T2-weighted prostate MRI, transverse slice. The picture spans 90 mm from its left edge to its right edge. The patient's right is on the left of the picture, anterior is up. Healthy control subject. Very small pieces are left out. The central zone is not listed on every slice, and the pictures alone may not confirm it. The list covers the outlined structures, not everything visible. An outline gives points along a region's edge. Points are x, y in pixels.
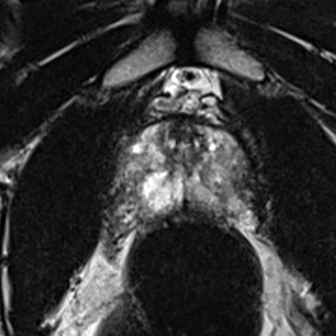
The peripheral zone is at outline (160, 121) (170, 122) (161, 136) (161, 150) (186, 178) (207, 156) (211, 142) (199, 125) (235, 138) (245, 163) (239, 205) (225, 213) (201, 213) (189, 205) (185, 189) (175, 211) (159, 218) (133, 214) (123, 188) (125, 151) (146, 127). Position of the transition zone (TZ): outline (171, 123) (190, 123) (209, 138) (206, 157) (191, 177) (181, 177) (161, 149) (161, 135). The anterior fibromuscular stroma is at outline (169, 112) (186, 112) (193, 116) (207, 118) (209, 121) (215, 121) (217, 124) (213, 127) (208, 127) (202, 123) (191, 121) (188, 118) (175, 118) (170, 121) (159, 121) (163, 114). The gland measures 32 mm transverse by 28 mm anteroposterior on this slice. The transition zone makes up about 20% of the gland's cross-section. The peripheral zone is hyperintense to the transition zone.